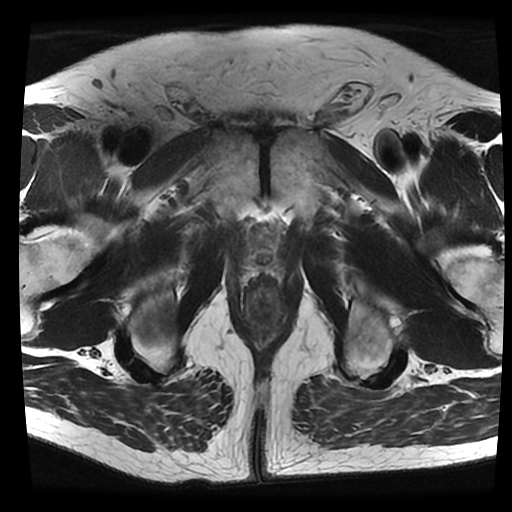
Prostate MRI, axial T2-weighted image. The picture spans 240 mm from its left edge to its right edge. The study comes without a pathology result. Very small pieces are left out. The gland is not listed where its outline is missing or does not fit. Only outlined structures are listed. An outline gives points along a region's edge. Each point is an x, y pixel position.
- The slice passes through the prostate at the apex.
- The prostate gland is at outline (274, 220) (280, 220) (284, 226) (281, 253) (268, 267) (253, 268) (244, 253) (244, 230) (249, 222) (265, 224).
- Periprostatic fat: outline (291, 193) (297, 197) (298, 209) (288, 228) (279, 220) (259, 223) (249, 217) (235, 219) (235, 208) (245, 198) (251, 198) (261, 210) (268, 212) (280, 198). It is outlined anterior to the prostate. Anterior midline fat thickness: 6 mm.
- The lesion (anterior gland on both sides of the midline): outline (269, 224) (276, 225) (277, 231) (269, 238) (257, 236) (252, 231) (253, 225) (265, 227). Size on this slice: 12 x 7 mm.